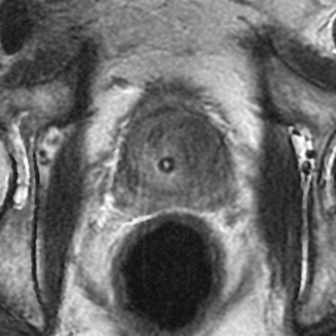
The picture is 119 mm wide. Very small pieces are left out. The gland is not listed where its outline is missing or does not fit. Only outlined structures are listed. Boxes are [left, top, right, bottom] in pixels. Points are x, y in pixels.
{"study": "Prostate MRI, axial T2-weighted image", "prostate": "box [104, 84, 248, 220]", "periprostatic adipose tissue": "(232, 73); anterior to and on both sides of the gland; 10 mm thick in the anterior midline; 0.9 times the gland's area", "lesion 1": "left side of the gland; (208, 160); 29 x 16 mm; mildly hypointense to the adjacent tissue", "lesion 2": "right posterior gland; (124, 190); 17 x 11 mm", "gland size": "51 x 48 mm (transverse x anteroposterior)"}